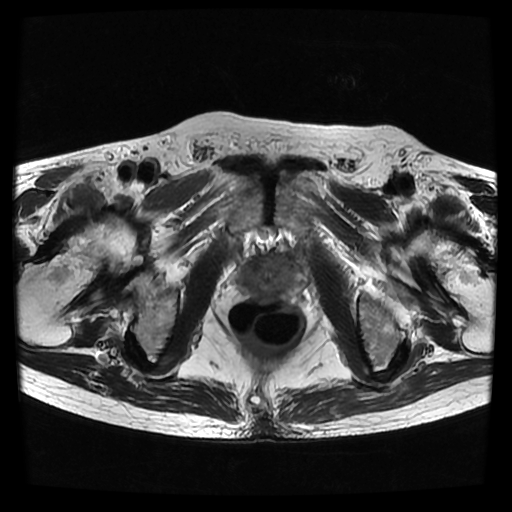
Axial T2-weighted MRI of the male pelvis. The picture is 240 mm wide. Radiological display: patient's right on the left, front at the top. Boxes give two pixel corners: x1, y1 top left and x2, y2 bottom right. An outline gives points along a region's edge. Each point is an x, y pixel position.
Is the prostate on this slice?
Yes.
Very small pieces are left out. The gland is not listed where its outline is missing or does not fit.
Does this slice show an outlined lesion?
Yes, one.
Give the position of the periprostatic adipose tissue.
Box x1=242 y1=225 x2=299 y2=257.
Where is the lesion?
Box x1=239 y1=253 x2=293 y2=279.
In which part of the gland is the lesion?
In the anterior gland on both sides of the midline.
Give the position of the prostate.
Box x1=233 y1=251 x2=308 y2=305.
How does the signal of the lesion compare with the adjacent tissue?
Mildly hypointense.